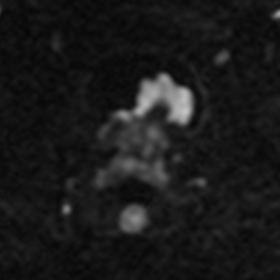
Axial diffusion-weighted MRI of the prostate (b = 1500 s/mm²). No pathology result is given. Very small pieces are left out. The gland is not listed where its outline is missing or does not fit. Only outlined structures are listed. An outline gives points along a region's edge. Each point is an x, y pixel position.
Prostate gland: outline 148,68 176,68 206,92 203,124 200,130 171,133 164,187 131,187 119,196 98,196 93,178 108,161 102,127 117,119 117,105 129,96 132,81. The lesion (left anterior gland, crossing the midline): outline 148,68 176,68 206,92 200,130 172,130 160,113 149,121 118,121 117,105 129,96 132,81. It takes up about 45% of the gland's cross-section. It is markedly hyperintense to the adjacent prostate tissue.